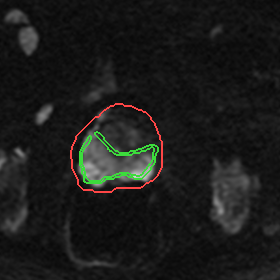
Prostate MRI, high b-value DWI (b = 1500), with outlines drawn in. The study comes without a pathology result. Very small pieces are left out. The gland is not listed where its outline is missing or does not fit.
Outlines: The red line outlines the prostate. Green: a lesion in the gland on both sides of the midline.
Relative to the tissue around it, the lesion is markedly hyperintense.